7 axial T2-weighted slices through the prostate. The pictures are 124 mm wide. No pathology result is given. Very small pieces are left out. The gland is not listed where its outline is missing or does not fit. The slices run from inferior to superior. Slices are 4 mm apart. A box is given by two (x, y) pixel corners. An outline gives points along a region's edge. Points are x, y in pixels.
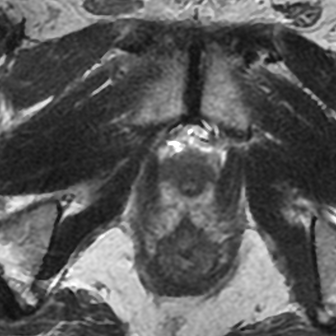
Picture 1, apex. Position of the prostate: box (155, 146)-(222, 207). Lesion 1 is in the right anterior gland, crossing the midline, at box (158, 151)-(209, 183).
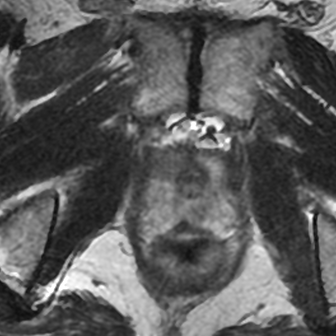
Picture 2, apex. Prostate: box (127, 145)-(246, 260). Lesion 1 is in the right anterior gland, at (169, 165).
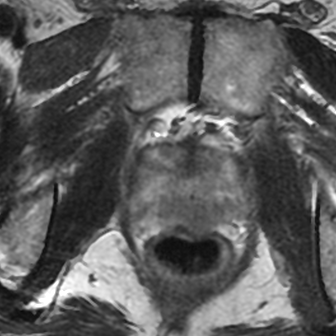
Picture 3, mid-gland. The prostate is at box (127, 139)-(251, 241). Lesion 2 (posterior gland on both sides of the midline): box (133, 192)-(245, 233).
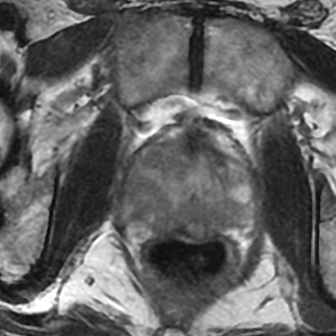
Picture 4, mid-gland. Position of the prostate: box (114, 127)-(259, 265). Lesion 2 (gland on both sides of the midline, in 2 parts on this slice): box (123, 173)-(256, 239); box (142, 132)-(197, 179).
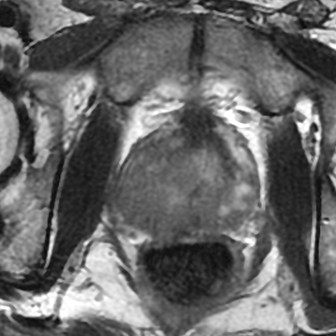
Picture 5, mid-gland. The prostate is at box (110, 103)-(259, 242). Lesion 2 lies in the right side of the gland, crossing the midline: outline (161, 136) (171, 145) (162, 174) (164, 194) (173, 201) (222, 204) (223, 233) (156, 238) (123, 220) (115, 205) (120, 171) (139, 145).
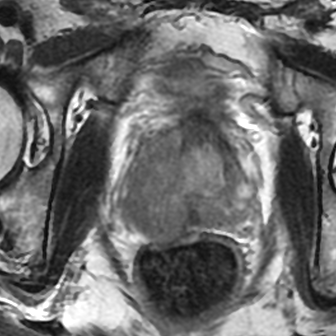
Picture 6. The prostate is at box (107, 98)-(264, 244). Lesion 2 lies in the gland on both sides of the midline: box (116, 107)-(260, 241).
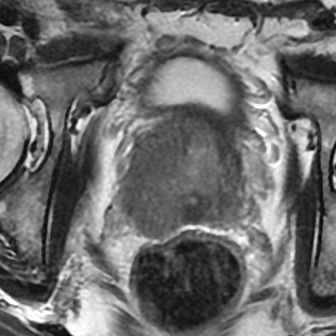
Picture 7. Prostate: box (115, 101)-(255, 241). Lesion 2 lies in the right side of the gland: box (121, 111)-(212, 235).
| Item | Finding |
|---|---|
| Gland | 58 x 54 mm (transverse x anteroposterior) on picture 6 |
| Lesion 1 | right anterior gland, crossing the midline, apex; pictures 1 to 2, largest on picture 2 (20 x 13 mm), about 1.3 mL; mildly hypointense to the adjacent tissue on picture 2 |
| Lesion 2 | right side of the gland, crossing the midline; pictures 3 to 7, largest on picture 6 (55 x 49 mm), about 19 mL |